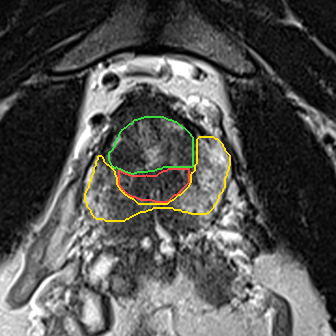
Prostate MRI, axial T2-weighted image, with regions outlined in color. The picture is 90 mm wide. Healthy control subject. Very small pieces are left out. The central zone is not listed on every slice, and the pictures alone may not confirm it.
- Red: the central zone (CZ).
- The yellow line outlines the peripheral zone (PZ).
- The green line outlines the transition zone.
About 35% of the gland's area here is transition zone. The peripheral zone is hyperintense to the transition zone.